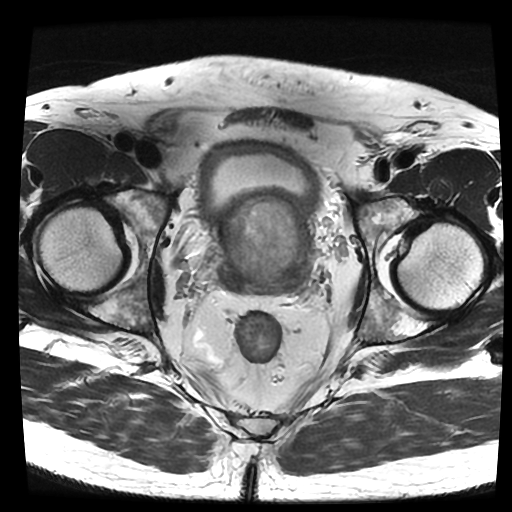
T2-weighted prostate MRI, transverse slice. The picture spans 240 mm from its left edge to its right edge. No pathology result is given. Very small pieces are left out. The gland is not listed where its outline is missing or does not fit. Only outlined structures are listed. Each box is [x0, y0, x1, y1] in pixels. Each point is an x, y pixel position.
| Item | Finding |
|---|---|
| Prostate | box [219, 191, 317, 297] |
| Central gland | (267, 239) |
| Lesion | none outlined |
| Central gland share | about 65% of the gland's area |